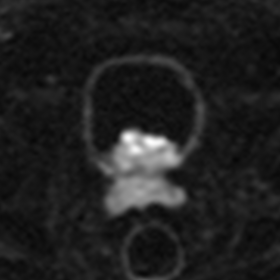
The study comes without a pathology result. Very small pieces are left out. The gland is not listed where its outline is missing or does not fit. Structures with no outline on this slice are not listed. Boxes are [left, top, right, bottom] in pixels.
- DWI of the prostate at b = 1500 s/mm², axial slice.
- Position of the prostate: box [92, 114, 195, 223].
- The lesion (anterior gland on both sides of the midline): box [108, 124, 182, 174]. It takes up about 35% of the gland's cross-section. Relative to the tissue around it, it is hyperintense.